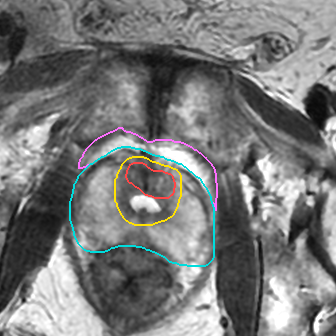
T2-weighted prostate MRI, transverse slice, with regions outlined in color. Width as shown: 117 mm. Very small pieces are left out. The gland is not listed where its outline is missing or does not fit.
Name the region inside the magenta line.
The periprostatic fat.
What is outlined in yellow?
The central gland.
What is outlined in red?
A lesion in the left anterior central gland, crossing the midline.
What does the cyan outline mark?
The prostate gland.
Level: mid-gland. Relative to the tissue around it, the lesion is hypointense. On this slice the prostate is 49 mm wide and 41 mm front to back. The central gland makes up about 30% of the gland's cross-section.